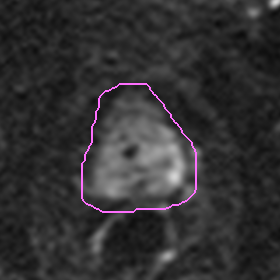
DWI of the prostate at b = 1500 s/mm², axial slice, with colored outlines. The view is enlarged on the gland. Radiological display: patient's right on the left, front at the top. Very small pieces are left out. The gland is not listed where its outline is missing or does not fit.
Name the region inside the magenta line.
The prostate.